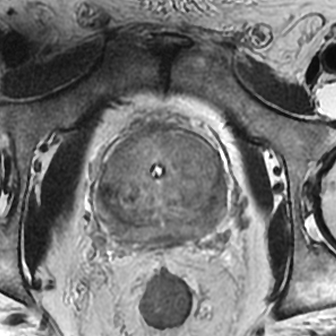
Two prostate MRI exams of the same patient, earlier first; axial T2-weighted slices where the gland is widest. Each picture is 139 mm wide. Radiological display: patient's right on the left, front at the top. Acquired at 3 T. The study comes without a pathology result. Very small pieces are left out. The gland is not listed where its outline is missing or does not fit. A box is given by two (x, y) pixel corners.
The prostate gland is at box (91, 123)-(227, 246).
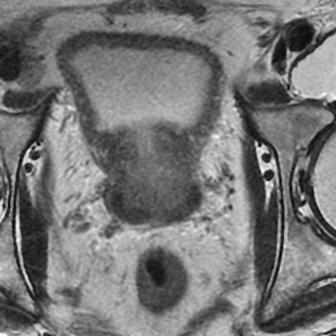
The prostate gland is at box (103, 125)-(207, 226).
The gland's cross-section is smaller on the later exam: 56 x 51 mm, then 43 x 42 mm (transverse x anteroposterior).